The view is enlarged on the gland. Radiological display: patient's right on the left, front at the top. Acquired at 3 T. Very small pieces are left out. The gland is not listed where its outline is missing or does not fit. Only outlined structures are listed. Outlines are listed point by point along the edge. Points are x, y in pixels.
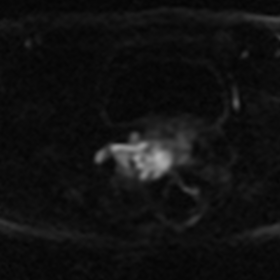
Axial diffusion-weighted MRI of the prostate (b = 2000 s/mm²). The prostate gland is at outline 177,111 197,111 207,119 207,131 195,166 179,185 169,190 140,190 128,185 110,167 86,164 86,148 91,141 138,120. The lesion (right side of the gland, crossing the midline): outline 126,139 153,139 169,150 173,163 165,186 140,183 132,173 132,166 122,157 93,159 100,146. It takes up about 35% of the gland's cross-section. Relative to the tissue around it, it is markedly hyperintense.